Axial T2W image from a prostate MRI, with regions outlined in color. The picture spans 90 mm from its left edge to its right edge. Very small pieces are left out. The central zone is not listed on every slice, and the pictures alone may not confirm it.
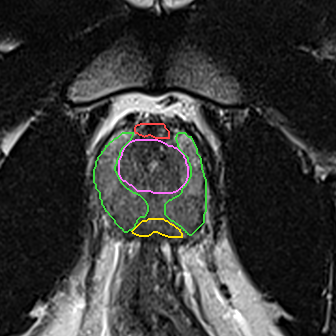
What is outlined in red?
The anterior fibromuscular stroma (AFMS).
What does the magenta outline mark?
The transition zone (TZ).
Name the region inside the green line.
The peripheral zone.